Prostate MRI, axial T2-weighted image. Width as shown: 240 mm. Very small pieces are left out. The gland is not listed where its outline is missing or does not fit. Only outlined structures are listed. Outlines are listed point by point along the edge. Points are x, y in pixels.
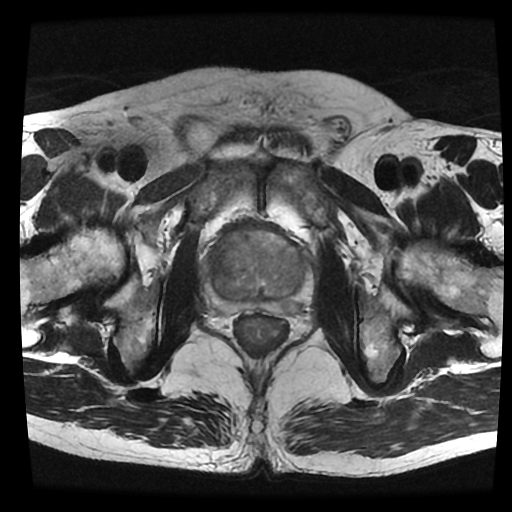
{"level": "mid-gland", "prostate": "outline 244,216 283,226 310,253 317,301 304,316 232,317 208,304 202,265 211,240 226,225", "central gland": "outline 236,226 271,230 296,246 306,273 295,293 279,300 241,300 227,297 214,287 210,267 216,246", "periprostatic fat": "outline 237,189 246,189 245,193 262,212 266,211 268,197 272,192 283,190 290,194 308,216 314,233 312,240 307,241 286,228 243,216 233,219 220,227 213,235 204,252 200,256 195,256 195,245 200,229 222,200; anterior to the gland; 7 mm thick in the anterior midline", "lesion": "right central gland; outline 220,253 225,253 240,269 240,279 230,286 223,285 217,277 217,257; 16 x 11 mm; mildly hypointense to the adjacent tissue"}